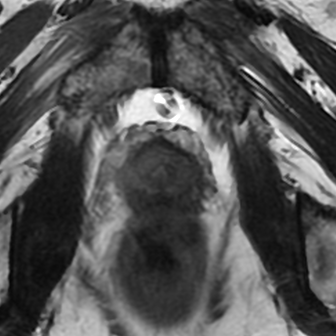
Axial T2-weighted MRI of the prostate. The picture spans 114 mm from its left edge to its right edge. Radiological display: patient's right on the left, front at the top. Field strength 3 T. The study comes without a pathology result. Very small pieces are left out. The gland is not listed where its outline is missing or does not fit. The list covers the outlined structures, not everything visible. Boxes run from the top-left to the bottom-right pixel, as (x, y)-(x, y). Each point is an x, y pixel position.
Level: mid-gland. Position of the prostate gland: box (103, 118)-(214, 213). Periprostatic fat: (102, 244). It lies anterior to, posterior to and on both sides of the gland. In the midline the fat in front of the gland is 10 mm thick. Fat-to-gland area ratio on this slice: about 1.2. The lesion lies in the posterior gland on both sides of the midline: (139, 198). Size on this slice: 25 x 7 mm. It is mildly hypointense to the adjacent prostate tissue. On this slice the prostate is 38 mm wide and 32 mm front to back.